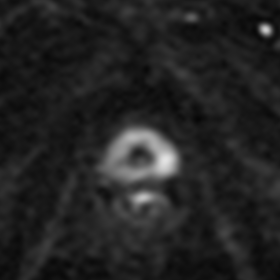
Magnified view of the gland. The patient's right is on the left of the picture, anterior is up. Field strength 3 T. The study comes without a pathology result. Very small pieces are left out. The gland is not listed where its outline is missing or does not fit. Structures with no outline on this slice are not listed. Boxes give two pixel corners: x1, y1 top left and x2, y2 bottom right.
- Axial diffusion-weighted MRI of the prostate (b = 1500 s/mm²).
- Position of the prostate: box x1=93 y1=121 x2=197 y2=195.
- The lesion (left side of the gland): box x1=149 y1=136 x2=186 y2=180. Relative to the tissue around it, it is hyperintense.